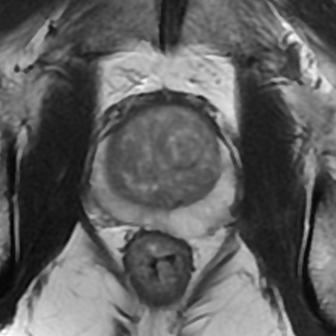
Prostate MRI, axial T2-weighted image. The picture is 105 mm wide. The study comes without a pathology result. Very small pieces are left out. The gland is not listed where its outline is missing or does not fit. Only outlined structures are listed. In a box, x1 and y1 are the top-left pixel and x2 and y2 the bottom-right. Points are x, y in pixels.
Findings: Level: mid-gland. The prostate gland is at box x1=86 y1=91 x2=241 y2=237. Position of the central gland: (167, 154). Position of the periprostatic fat: (209, 72). It is outlined anterior to the prostate. Its area is about 0.4 times that of the gland on this slice. This slice has no outlined lesion. The gland measures 48 mm transverse by 45 mm anteroposterior on this slice.